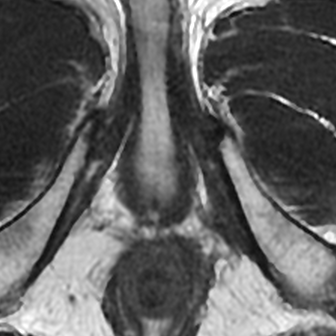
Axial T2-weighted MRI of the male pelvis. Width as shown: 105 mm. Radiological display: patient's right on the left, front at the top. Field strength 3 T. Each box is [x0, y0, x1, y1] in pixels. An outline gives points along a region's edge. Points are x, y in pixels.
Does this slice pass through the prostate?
No. The slice lies below the apex of the gland.